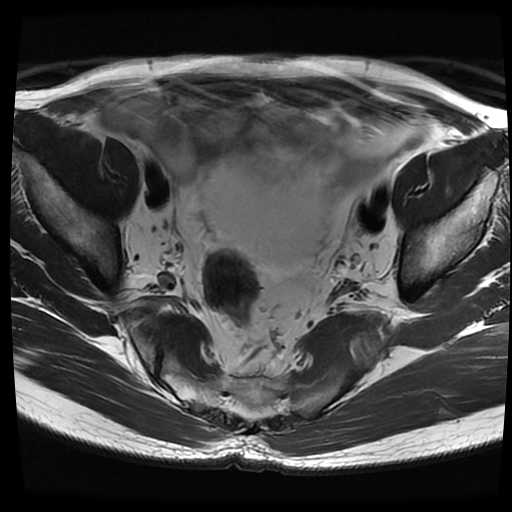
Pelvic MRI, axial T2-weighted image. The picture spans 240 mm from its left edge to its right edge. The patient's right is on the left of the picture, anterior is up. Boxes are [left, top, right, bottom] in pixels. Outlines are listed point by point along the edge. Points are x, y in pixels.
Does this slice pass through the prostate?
No. The slice is superior to the prostate base.